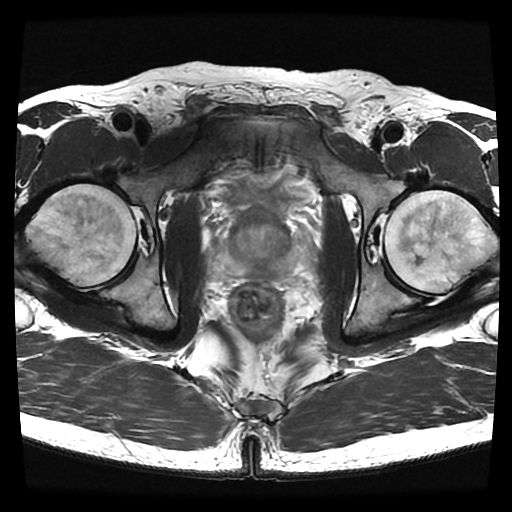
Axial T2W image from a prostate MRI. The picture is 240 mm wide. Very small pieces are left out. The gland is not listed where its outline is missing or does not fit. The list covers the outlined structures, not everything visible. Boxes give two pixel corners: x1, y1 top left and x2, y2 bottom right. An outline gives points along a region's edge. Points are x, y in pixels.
Position of the prostate gland: box x1=227 y1=206 x2=302 y2=281. Periprostatic adipose tissue: outline 240,157 260,166 282,158 309,170 324,210 322,251 291,234 268,206 246,210 230,224 222,242 202,248 208,182 220,164. It lies anterior to and on both sides of the gland. In the midline the fat in front of the gland is 19 mm thick. The lesion (right posterior gland, crossing the midline): box x1=238 y1=256 x2=281 y2=278. It measures 20 x 10 mm. Relative to the tissue around it, it is mildly hypointense.